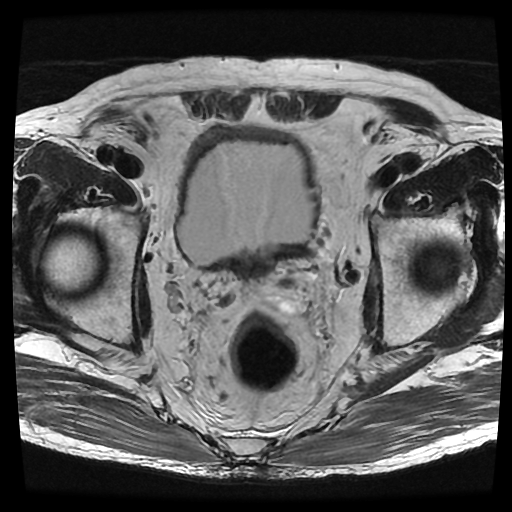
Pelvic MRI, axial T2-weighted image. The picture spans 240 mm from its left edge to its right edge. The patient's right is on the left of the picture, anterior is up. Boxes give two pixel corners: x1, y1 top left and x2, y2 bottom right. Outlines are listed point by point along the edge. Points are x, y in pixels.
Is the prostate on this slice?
The prostate is not on this slice. The slice is superior to the prostate base.